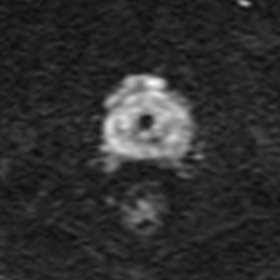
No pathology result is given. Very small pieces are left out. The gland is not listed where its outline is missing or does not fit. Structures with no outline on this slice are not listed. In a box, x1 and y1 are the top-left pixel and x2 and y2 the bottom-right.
DWI of the prostate at b = 1500 s/mm², axial slice. Position of the prostate: box x1=90 y1=62 x2=207 y2=175. This slice has no outlined lesion.